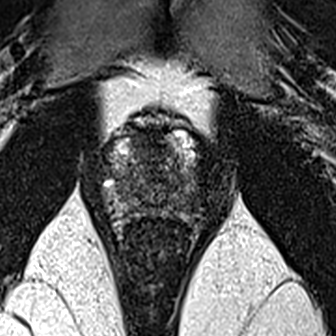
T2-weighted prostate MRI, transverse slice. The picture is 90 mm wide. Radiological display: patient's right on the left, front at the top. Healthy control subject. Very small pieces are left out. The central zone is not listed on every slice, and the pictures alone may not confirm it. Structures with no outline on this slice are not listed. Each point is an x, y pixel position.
- Peripheral zone (PZ): (177, 183).
- Position of the anterior fibromuscular stroma (AFMS): (146, 131).